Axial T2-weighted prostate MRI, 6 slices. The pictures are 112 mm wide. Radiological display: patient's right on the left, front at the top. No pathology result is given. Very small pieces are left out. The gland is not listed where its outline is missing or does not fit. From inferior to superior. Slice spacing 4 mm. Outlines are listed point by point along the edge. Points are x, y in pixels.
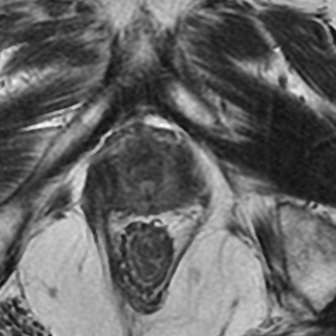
Picture 1, apex. Position of the prostate gland: outline 139,134 185,150 192,193 182,209 134,216 108,206 111,152.
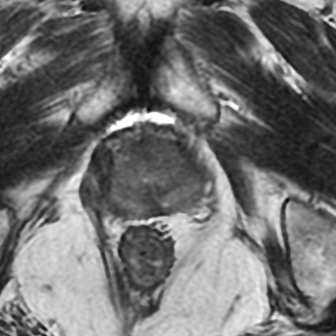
Picture 2, apex. The periprostatic fat is at outline 131,101 151,107 172,108 185,117 185,127 147,122 127,126 110,135 100,133 103,117 112,109. The lesion lies in the left posterior gland: outline 163,163 195,165 207,180 205,198 173,215 150,212 144,177.
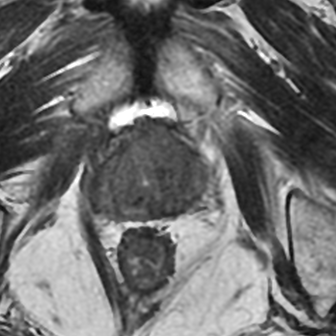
Picture 3, mid-gland. Position of the periprostatic fat: outline 133,91 172,95 178,103 178,115 175,118 164,118 161,115 143,114 107,128 103,122 103,110 117,97. The lesion lies in the left side of the gland: outline 186,143 210,163 211,197 184,224 156,226 145,202 157,191 160,159.
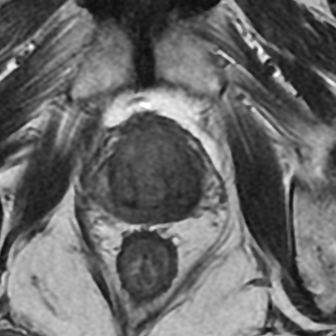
Picture 4, mid-gland. The periprostatic fat is at outline 130,81 133,84 177,81 213,97 221,109 231,139 236,163 234,192 230,192 226,174 206,136 198,128 156,111 138,111 98,131 90,141 75,177 73,180 69,178 69,154 82,119 107,90. The lesion (posterior gland on both sides of the midline, in 2 parts on this slice): outline 116,154 133,164 140,186 138,208 128,214 113,206 107,193 107,165; outline 183,158 197,163 206,194 193,216 169,223 161,214 161,193 170,171.
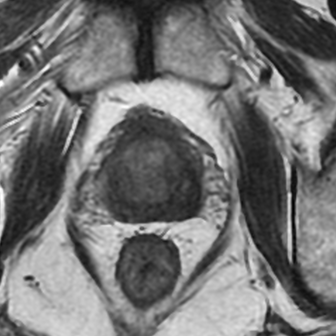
Picture 5, base. Periprostatic fat: outline 162,71 180,71 223,93 240,145 234,192 220,154 177,114 138,107 99,141 66,201 65,159 91,89 119,73. The lesion (prostate region, across the midline): outline 177,147 192,152 204,169 206,214 181,227 116,227 101,204 101,181 109,164 121,159 130,166 138,198 149,203 167,198 161,162.
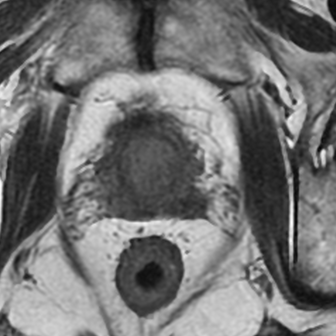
Picture 6, base. The periprostatic fat is at outline 111,66 135,70 179,66 224,88 240,121 243,140 244,231 229,232 219,225 223,208 217,188 219,163 199,142 188,121 168,108 127,112 107,125 90,161 83,203 85,226 74,233 67,231 58,195 59,145 66,117 81,85. The lesion (prostate region, across the midline, in 2 parts on this slice): outline 116,183 130,184 155,207 157,217 148,226 120,225 105,215 106,191; outline 192,153 202,154 210,166 201,186 213,198 211,215 192,226 168,223 157,212 157,194 177,165.
The gland measures 52 x 42 x 24 mm (transverse x anteroposterior x craniocaudal), with an outlined volume of about 30 mL. The lesion is in the prostate region, mostly left of the midline, apex to base, on pictures 2 to 6, largest on picture 5 (36 x 26 mm), about 8.7 mL; hypointense to the adjacent tissue on picture 5. The outlined periprostatic fat has a volume of about 14 mL, 0.5 times that of the gland.